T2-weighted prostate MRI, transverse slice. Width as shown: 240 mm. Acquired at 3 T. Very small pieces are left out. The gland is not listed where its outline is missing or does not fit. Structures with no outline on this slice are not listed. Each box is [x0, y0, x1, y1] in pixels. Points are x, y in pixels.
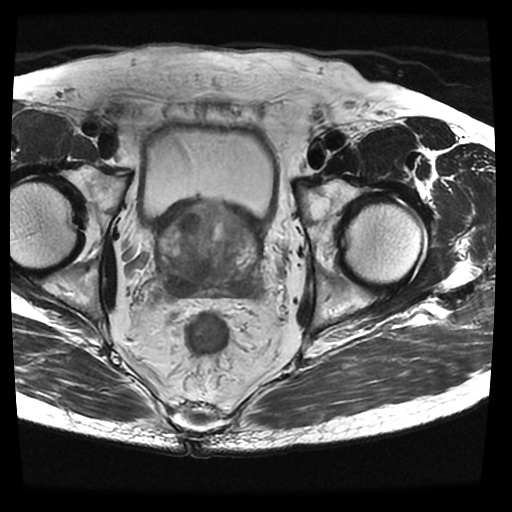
Level: base. The prostate gland is at box [152, 195, 265, 300]. Central gland: (206, 244). The lesion (right anterior central gland): (189, 223). Size on this slice: 14 x 11 mm. It is hypointense to the adjacent prostate tissue. The gland measures 53 mm transverse by 49 mm anteroposterior on this slice. About 70% of the gland's area here is central gland.